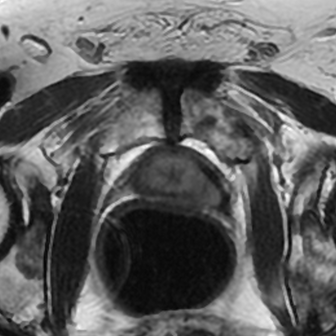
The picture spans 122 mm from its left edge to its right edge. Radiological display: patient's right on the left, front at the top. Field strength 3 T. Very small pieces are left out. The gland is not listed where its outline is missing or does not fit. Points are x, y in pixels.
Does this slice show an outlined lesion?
Yes, one.
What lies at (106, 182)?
The periprostatic fat.
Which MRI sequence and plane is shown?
Axial T2-weighted MRI of the prostate.
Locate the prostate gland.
(172, 174).
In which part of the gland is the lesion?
In the left side of the gland.
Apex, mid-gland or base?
Mid-gland.
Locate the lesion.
(203, 188).